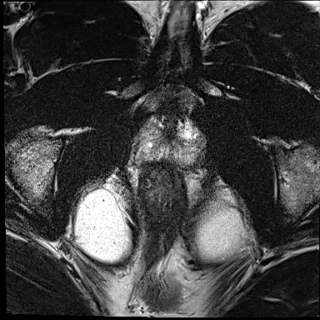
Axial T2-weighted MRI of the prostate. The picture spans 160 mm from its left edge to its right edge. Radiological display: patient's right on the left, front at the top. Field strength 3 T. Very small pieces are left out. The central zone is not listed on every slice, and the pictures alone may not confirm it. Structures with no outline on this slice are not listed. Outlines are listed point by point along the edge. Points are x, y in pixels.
Findings: Peripheral zone (PZ): right part outline 152,119 161,123 161,134 167,148 155,160 140,160 136,154 135,133; left part outline 181,120 196,123 206,137 204,156 189,167 173,154 180,141. Transition zone (TZ): outline 170,123 179,125 181,135 178,143 174,145 168,145 162,137 163,126. Anterior fibromuscular stroma: outline 163,113 176,113 178,119 174,122 164,122 163,118 161,117. On this slice the prostate is 35 mm wide and 26 mm front to back. The peripheral zone has higher T2 signal than the transition zone.